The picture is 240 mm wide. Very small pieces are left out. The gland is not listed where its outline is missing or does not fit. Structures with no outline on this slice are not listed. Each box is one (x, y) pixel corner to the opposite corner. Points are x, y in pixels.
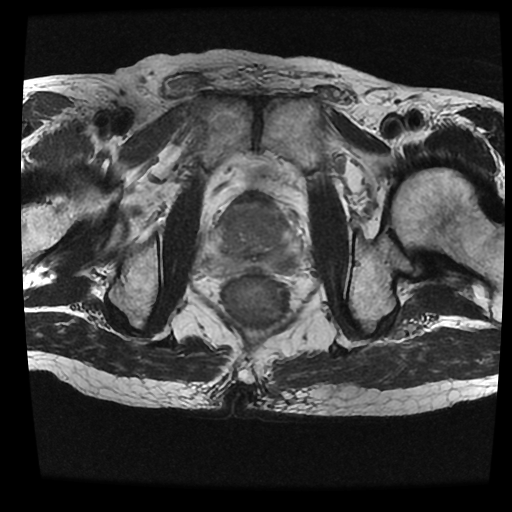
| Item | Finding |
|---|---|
| Study | Axial T2-weighted MRI of the prostate |
| Prostate | box (205, 191) to (303, 279) |
| Central gland | (252, 229) |
| Periprostatic adipose tissue | (277, 178); anterior to and on both sides of the gland |
| Lesion | left anterior central gland, crossing the midline; (262, 221); 22 x 12 mm |
| Gland size | 46 x 41 mm (transverse x anteroposterior) |
| Central gland share | about 45% of the gland's area |